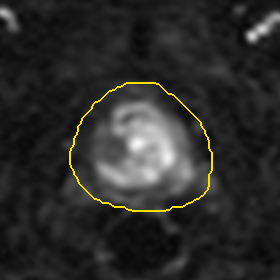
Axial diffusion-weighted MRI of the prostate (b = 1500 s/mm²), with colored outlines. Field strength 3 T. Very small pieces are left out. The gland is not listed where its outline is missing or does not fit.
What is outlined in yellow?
The prostate.